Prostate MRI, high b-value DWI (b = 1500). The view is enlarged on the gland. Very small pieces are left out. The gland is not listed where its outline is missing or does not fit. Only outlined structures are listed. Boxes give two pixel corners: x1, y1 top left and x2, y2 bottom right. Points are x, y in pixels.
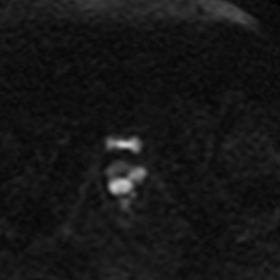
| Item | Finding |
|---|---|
| Prostate gland | box x1=98 y1=132 x2=160 y2=211 |
| Lesion 1 | anterior gland on both sides of the midline; (121, 141); markedly hyperintense to the adjacent tissue |
| Lesion 2 | gland on both sides of the midline; box x1=105 y1=161 x2=151 y2=199; about 30% of the gland's cross-section; markedly hyperintense to the adjacent tissue |